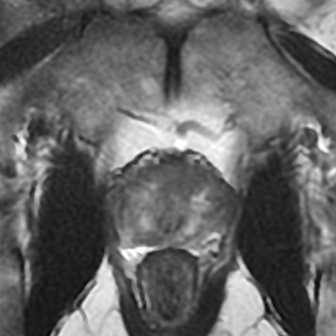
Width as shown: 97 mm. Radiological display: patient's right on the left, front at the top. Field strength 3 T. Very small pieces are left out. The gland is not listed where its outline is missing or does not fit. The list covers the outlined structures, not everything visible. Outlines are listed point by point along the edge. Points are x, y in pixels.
Findings: T2-weighted prostate MRI, transverse slice. Prostate gland: outline (155, 147) (197, 150) (235, 189) (237, 215) (221, 241) (145, 248) (121, 238) (116, 192) (131, 163). Position of the central gland: outline (167, 189) (186, 191) (191, 210) (180, 230) (163, 235) (153, 224) (152, 203). Position of the periprostatic adipose tissue: outline (142, 77) (154, 77) (169, 102) (196, 83) (213, 87) (226, 101) (249, 140) (247, 179) (240, 190) (202, 155) (185, 148) (140, 153) (104, 184) (95, 179) (96, 158) (125, 92). It lies anterior to the gland. Lesion 1 lies in the anterior gland on both sides of the midline: outline (158, 151) (189, 151) (197, 155) (214, 171) (214, 186) (200, 194) (144, 189) (133, 175) (143, 160). Size on this slice: 24 x 12 mm. It occupies about 25% of the gland on this slice. Relative to the tissue around it, it is mildly hypointense. Lesion 2 lies in the right posterior peripheral zone: outline (139, 230) (156, 230) (165, 242) (142, 245) (134, 240). Size on this slice: 9 x 4 mm. It is mildly hypointense to the adjacent prostate tissue. The gland measures 35 mm transverse by 29 mm anteroposterior on this slice. The central gland makes up about 15% of the gland's cross-section.